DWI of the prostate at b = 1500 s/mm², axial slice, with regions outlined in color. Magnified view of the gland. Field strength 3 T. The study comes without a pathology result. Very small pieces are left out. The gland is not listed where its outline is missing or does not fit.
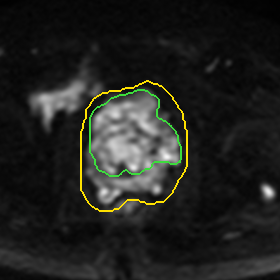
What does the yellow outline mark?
The prostate.
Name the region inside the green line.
A lesion in the gland on both sides of the midline.